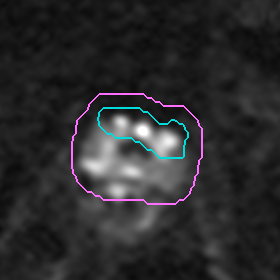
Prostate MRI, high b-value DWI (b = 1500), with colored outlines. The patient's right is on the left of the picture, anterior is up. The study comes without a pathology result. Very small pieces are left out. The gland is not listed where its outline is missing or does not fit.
{"magenta": "prostate gland", "cyan": "a lesion in the anterior gland on both sides of the midline"}